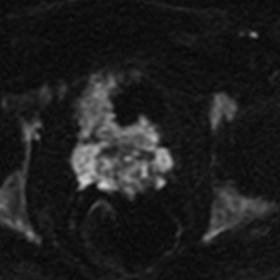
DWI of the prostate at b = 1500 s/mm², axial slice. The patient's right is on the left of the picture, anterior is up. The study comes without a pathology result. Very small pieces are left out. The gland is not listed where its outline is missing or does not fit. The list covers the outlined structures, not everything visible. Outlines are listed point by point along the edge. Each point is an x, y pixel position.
{"prostate": "outline 130,107 155,107 178,126 187,146 187,170 161,193 146,200 125,204 98,204 66,193 58,181 58,160 66,139 72,133 99,129 116,113", "lesion": "gland on both sides of the midline; outline 136,118 155,120 179,140 182,162 178,170 162,184 130,197 102,197 73,187 68,182 68,160 79,141 107,140 103,153 105,167 110,174 138,174 154,160 155,157 150,152 131,142 131,121; about 50% of the gland's cross-section; markedly hyperintense to the adjacent tissue"}